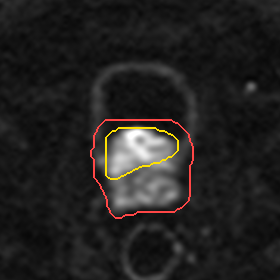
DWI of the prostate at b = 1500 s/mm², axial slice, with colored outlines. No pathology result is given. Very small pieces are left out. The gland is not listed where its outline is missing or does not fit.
- Outlined in red: the prostate.
- The yellow line outlines a lesion in the anterior gland on both sides of the midline.
Relative to the tissue around it, the lesion is markedly hyperintense.